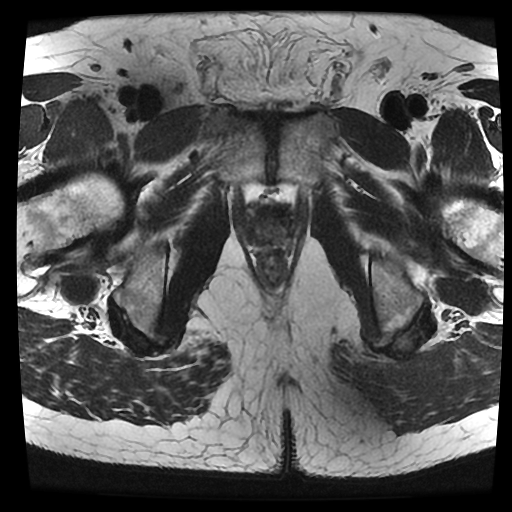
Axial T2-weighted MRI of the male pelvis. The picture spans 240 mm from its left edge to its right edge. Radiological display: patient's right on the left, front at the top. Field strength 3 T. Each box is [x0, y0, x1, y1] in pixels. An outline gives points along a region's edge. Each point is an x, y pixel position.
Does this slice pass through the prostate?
Yes.
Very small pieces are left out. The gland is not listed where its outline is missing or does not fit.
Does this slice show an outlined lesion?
Yes, one.
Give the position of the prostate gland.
(269, 222).
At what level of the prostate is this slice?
Apex.
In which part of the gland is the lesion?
In the left anterior gland, crossing the midline.
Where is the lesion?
(284, 218).
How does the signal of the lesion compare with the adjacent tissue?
Hypointense.
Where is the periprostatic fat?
(292, 190).